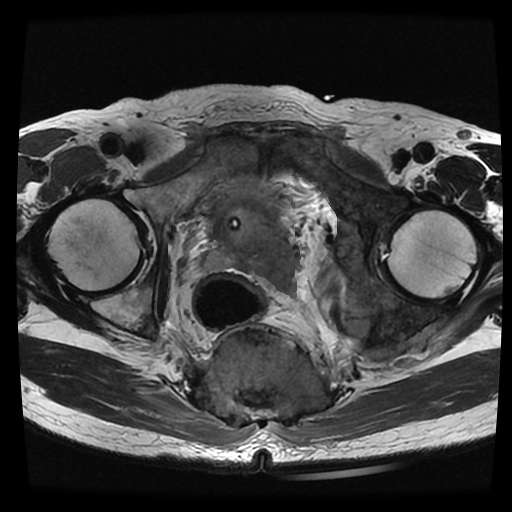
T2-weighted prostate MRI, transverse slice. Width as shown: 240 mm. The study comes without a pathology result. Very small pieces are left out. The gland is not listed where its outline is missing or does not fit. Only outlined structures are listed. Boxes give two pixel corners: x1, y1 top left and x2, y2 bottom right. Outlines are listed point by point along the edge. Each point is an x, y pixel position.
This slice is at the base. The prostate gland is at box x1=214 y1=198 x2=301 y2=299. Periprostatic adipose tissue, in 2 parts: outline 189,210 212,220 214,246 204,276 178,290 165,307 167,239 174,219; outline 288,174 315,183 339,216 336,245 305,284 292,227 283,216 291,205. It is outlined on both sides of the prostate. The lesion lies in the prostate region, mostly left of the midline: box x1=236 y1=239 x2=296 y2=295. Size on this slice: 34 x 18 mm. It takes up about 35% of the gland's cross-section. It is mildly hypointense to the adjacent prostate tissue. The gland measures 41 mm transverse by 47 mm anteroposterior on this slice.